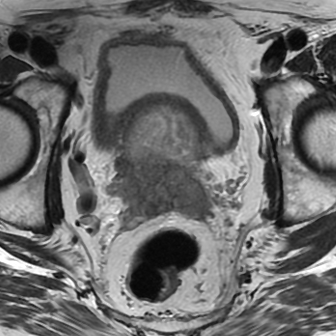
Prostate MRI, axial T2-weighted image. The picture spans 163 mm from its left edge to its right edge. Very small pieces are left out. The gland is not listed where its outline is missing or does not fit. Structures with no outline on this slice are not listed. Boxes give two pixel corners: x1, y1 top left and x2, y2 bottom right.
The lesion is in the prostate region, across the midline, at box x1=104 y1=152 x2=214 y2=224. Size on this slice: 55 x 35 mm.